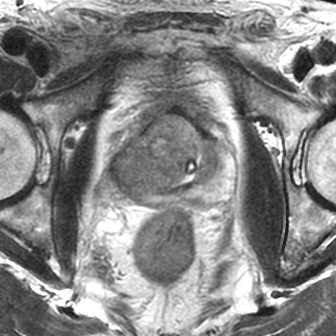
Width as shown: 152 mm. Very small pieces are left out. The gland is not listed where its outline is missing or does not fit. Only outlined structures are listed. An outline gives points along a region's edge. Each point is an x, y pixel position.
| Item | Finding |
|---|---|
| Study | Axial T2W image from a prostate MRI |
| Prostate | outline 160,102 197,105 226,130 237,166 223,201 204,210 150,209 111,180 111,158 131,120 |
| Periprostatic adipose tissue | outline 143,59 207,60 226,71 231,95 244,119 248,137 244,190 237,197 238,152 227,123 209,108 192,101 158,100 140,106 131,115 108,163 108,176 123,204 87,226 89,173 111,90 116,77 127,65; anterior to and on both sides of the gland, more on the right; 0.8 times the gland's area |
| Lesion | gland on both sides of the midline; outline 164,104 198,108 215,122 217,163 211,176 196,185 196,162 188,161 174,190 142,203 111,177 110,166 138,116; 52 x 40 mm; about 70% of the gland's cross-section |
| Gland size | 57 x 48 mm (transverse x anteroposterior) |